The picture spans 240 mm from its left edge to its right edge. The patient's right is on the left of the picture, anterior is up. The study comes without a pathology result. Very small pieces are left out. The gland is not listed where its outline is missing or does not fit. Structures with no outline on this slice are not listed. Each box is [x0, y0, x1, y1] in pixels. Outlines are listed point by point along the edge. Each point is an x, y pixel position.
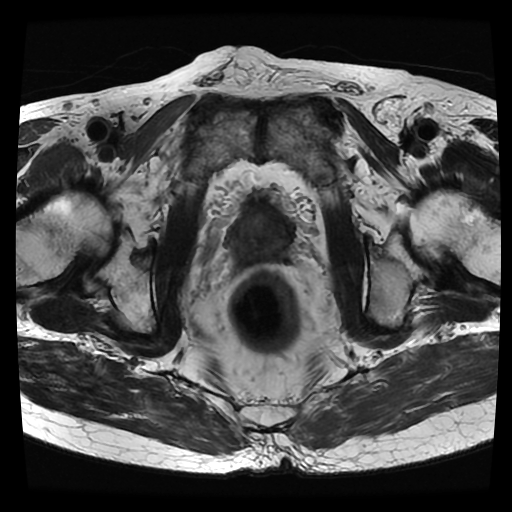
- T2-weighted prostate MRI, transverse slice.
- Position of the prostate: box [229, 197, 295, 267].
- Position of the periprostatic fat: outline 236,160 285,166 321,203 333,271 330,315 303,294 294,276 294,219 277,197 260,190 248,196 223,239 228,261 225,279 200,306 182,314 203,190 218,167. It is outlined anterior to and on both sides of the prostate. Anterior midline fat thickness: 14 mm.
- The lesion lies in the prostate region, across the midline: outline 280,235 289,235 291,240 278,257 261,263 239,263 245,252. It measures 27 x 9 mm.
- On this slice the prostate is 31 mm wide and 33 mm front to back.